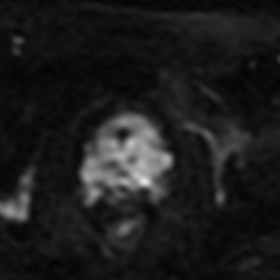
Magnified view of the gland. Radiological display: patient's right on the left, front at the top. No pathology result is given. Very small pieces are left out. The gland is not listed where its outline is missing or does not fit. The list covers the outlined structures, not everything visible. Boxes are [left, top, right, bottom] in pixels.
- DWI of the prostate at b = 1500 s/mm², axial slice.
- Position of the prostate gland: box [70, 101, 192, 219].
- The lesion (gland on both sides of the midline): box [79, 134, 183, 207]. It takes up about 45% of the gland's cross-section. Relative to the tissue around it, it is hyperintense.